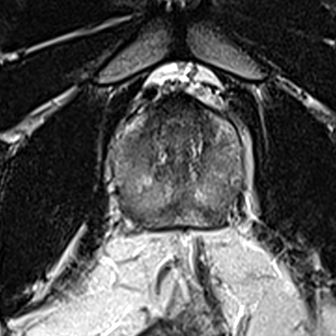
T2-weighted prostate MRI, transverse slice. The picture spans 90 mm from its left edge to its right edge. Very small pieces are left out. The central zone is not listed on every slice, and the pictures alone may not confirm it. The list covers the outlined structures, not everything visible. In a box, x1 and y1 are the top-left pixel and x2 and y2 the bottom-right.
Findings: The peripheral zone (PZ) lies on both sides: on the right at box x1=115 y1=117 x2=169 y2=220; on the left at box x1=192 y1=115 x2=243 y2=220. Position of the transition zone (TZ): box x1=141 y1=125 x2=212 y2=184. Anterior fibromuscular stroma: box x1=151 y1=104 x2=204 y2=115. On this slice the prostate is 35 mm wide and 33 mm front to back. The transition zone makes up about 30% of the gland's cross-section. The peripheral zone is hyperintense to the transition zone.